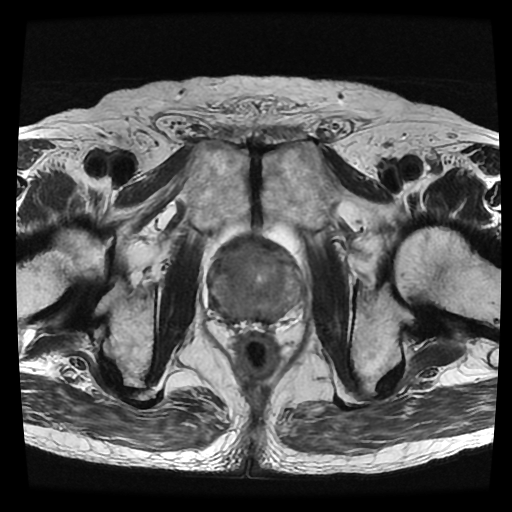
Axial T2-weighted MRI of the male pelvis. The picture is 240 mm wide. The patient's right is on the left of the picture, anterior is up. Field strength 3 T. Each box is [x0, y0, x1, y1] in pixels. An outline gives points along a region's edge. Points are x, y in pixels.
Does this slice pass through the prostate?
Yes.
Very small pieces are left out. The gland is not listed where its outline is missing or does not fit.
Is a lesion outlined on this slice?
Yes, two separate areas.
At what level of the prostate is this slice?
Mid-gland.
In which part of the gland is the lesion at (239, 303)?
In the right posterior gland, crossing the midline.
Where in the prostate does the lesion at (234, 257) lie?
In the right anterior gland.
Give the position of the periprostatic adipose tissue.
(284, 232).
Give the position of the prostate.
(253, 281).